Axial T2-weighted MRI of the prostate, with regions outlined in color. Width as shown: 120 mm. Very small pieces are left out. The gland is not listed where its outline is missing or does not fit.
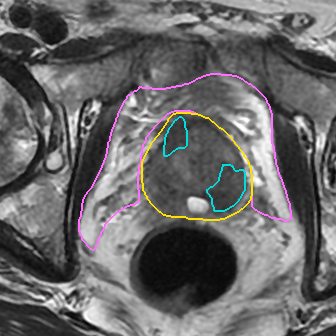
The magenta line outlines the periprostatic fat. Yellow: the prostate gland. Outlined in cyan: a lesion in the left side of the gland, in 2 parts on this slice, not all on that side.
Relative to the tissue around it, the lesion is mildly hypointense.